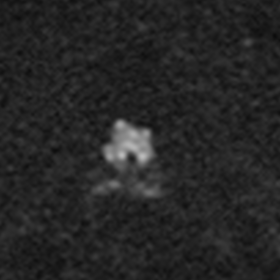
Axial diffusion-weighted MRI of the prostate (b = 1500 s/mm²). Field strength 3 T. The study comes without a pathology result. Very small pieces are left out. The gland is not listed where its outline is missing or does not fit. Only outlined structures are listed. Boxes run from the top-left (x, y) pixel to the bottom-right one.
{"prostate": "box (86, 105) to (183, 204)", "lesion": "right side of the gland, crossing the midline; box (97, 116) to (155, 165); about 30% of the gland's cross-section; markedly hyperintense to the adjacent tissue"}